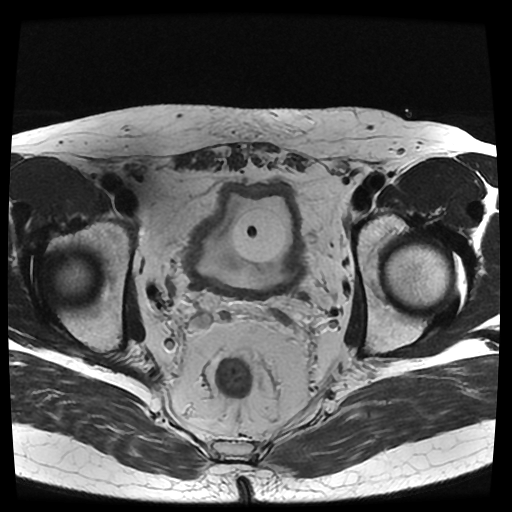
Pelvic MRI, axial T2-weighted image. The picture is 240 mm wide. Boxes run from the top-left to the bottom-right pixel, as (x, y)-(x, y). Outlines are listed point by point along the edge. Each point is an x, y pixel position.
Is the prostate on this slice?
The prostate is not on this slice. The slice is superior to the prostate base.